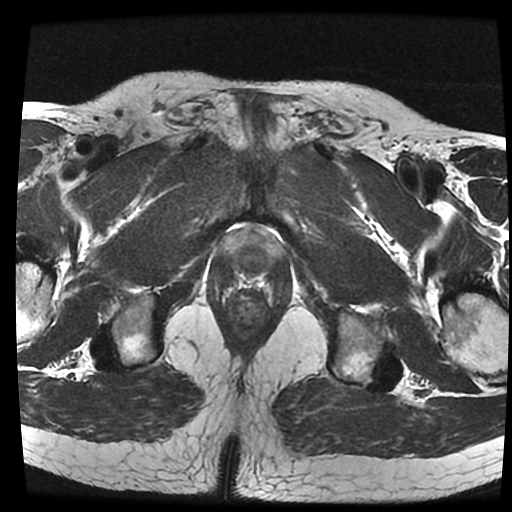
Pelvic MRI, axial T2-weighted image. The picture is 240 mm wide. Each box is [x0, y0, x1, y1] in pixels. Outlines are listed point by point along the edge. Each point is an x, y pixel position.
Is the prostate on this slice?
This slice does not pass through the prostate. The slice lies below the apex of the gland.